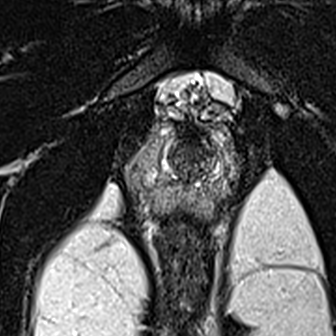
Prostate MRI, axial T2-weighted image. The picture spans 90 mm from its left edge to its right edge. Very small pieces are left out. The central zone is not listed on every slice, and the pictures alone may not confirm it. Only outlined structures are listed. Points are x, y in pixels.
{"peripheral zone (PZ)": "(168, 198)", "anterior fibromuscular stroma (AFMS)": "(188, 126)"}